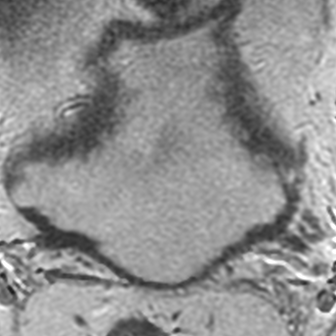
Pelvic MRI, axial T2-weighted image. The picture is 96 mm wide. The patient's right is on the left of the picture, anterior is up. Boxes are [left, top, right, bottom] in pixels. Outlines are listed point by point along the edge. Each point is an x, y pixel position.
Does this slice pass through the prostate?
The prostate is not on this slice. The slice is superior to the prostate base.